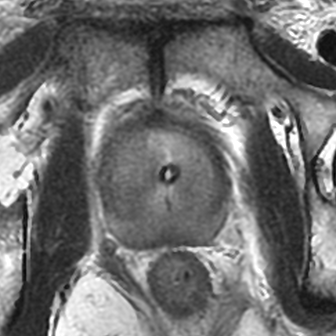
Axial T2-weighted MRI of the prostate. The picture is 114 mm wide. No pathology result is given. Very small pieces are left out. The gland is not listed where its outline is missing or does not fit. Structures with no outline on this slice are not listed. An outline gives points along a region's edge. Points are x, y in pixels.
This slice is at the mid-gland. Prostate gland: outline (145, 102) (170, 103) (201, 118) (236, 155) (243, 212) (223, 249) (135, 261) (108, 235) (96, 190) (97, 155) (111, 123). Position of the central gland: outline (155, 122) (202, 139) (218, 159) (218, 199) (194, 216) (136, 220) (111, 201) (118, 147) (130, 132). Periprostatic adipose tissue: outline (185, 68) (204, 68) (221, 76) (249, 117) (252, 125) (249, 193) (243, 164) (220, 130) (195, 108) (166, 97) (139, 98) (124, 107) (108, 124) (99, 140) (93, 168) (84, 174) (82, 147) (86, 127) (108, 94) (127, 80) (146, 75) (156, 83). It is outlined anterior to and on both sides of the prostate, more on the left. The lesion lies in the posterior peripheral zone on both sides of the midline: outline (224, 199) (232, 201) (231, 214) (218, 238) (212, 242) (199, 245) (166, 245) (139, 252) (130, 249) (124, 241) (126, 231) (141, 220) (188, 220) (200, 217) (216, 208). Size on this slice: 39 x 14 mm.